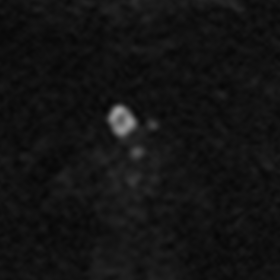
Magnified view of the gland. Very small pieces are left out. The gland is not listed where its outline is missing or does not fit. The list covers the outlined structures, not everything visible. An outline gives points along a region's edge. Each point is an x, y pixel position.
Findings: Prostate MRI, high b-value DWI (b = 2000). The lesion is in the prostate region, right of the midline, at outline (107, 94) (124, 94) (141, 108) (144, 124) (134, 144) (112, 145) (100, 134) (99, 105).